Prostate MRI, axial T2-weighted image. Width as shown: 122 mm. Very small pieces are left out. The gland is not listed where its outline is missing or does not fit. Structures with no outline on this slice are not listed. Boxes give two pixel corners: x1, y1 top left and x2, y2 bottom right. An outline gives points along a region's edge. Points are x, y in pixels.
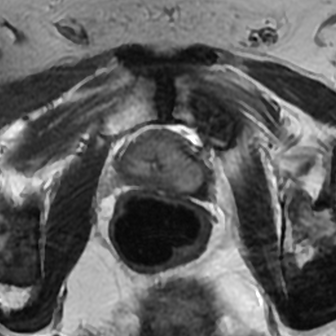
- This slice is at the mid-gland.
- Position of the prostate: box x1=113 y1=126 x2=222 y2=209.
- The periprostatic adipose tissue appears in 2 pieces: outline 147,116 155,116 155,125 135,134 121,146 111,164 112,187 104,194 97,194 97,171 108,142 125,124; outline 166,119 186,119 193,122 203,131 205,148 196,147 188,137 164,126. It is outlined anterior to and on both sides of the prostate, more on the right. In the midline the fat in front of the gland is 3 mm thick.
- The lesion is in the left posterior gland, at box x1=165 y1=151 x2=214 y2=203. It measures 21 x 16 mm. It takes up about 30% of the gland's cross-section.
- The gland measures 39 mm transverse by 30 mm anteroposterior on this slice.